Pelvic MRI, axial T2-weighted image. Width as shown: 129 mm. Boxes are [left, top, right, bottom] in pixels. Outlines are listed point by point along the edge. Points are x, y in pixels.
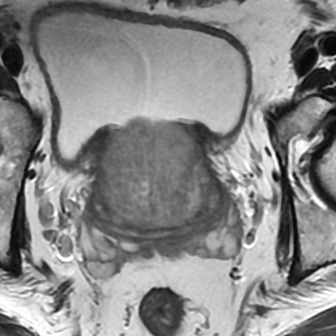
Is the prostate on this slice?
Yes.
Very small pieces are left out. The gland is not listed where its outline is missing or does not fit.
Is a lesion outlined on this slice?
No.
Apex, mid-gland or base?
Base.
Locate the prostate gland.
Box [86, 114, 231, 242].
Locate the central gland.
Box [96, 118, 222, 230].